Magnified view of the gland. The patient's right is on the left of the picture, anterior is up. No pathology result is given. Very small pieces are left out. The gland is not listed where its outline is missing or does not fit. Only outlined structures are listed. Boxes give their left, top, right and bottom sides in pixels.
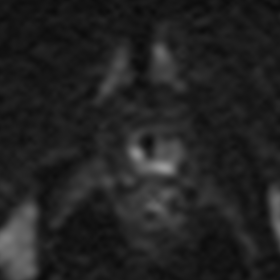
- Axial diffusion-weighted MRI of the prostate (b = 1500 s/mm²).
- The prostate is at box left=115, top=125, right=197, bottom=186.
- The lesion lies in the gland on both sides of the midline: box left=135, top=149, right=181, bottom=178. It occupies about 25% of the gland on this slice. It is markedly hyperintense to the adjacent prostate tissue.